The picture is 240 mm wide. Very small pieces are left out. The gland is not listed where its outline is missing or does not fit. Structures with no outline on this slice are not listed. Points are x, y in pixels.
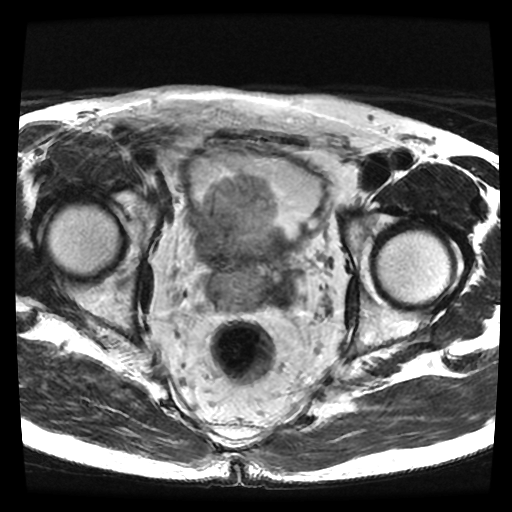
Axial T2-weighted MRI of the prostate. The lesion (prostate region, across the midline): (236, 287). It measures 58 x 37 mm.